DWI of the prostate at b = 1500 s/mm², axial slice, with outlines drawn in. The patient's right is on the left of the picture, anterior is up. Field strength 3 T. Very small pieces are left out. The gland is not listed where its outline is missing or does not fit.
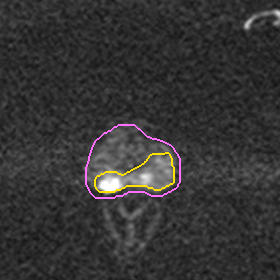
- Outlined in magenta: the prostate.
- Outlined in yellow: a lesion in the posterior gland on both sides of the midline.
The lesion is markedly hyperintense to the adjacent prostate tissue.